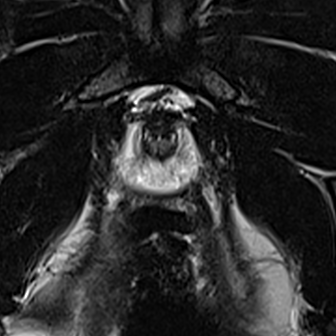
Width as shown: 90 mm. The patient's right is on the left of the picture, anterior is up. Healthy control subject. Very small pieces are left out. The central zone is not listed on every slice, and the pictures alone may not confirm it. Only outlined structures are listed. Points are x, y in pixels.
- T2-weighted prostate MRI, transverse slice.
- Position of the peripheral zone: (169, 177).
- Anterior fibromuscular stroma (AFMS): (152, 117).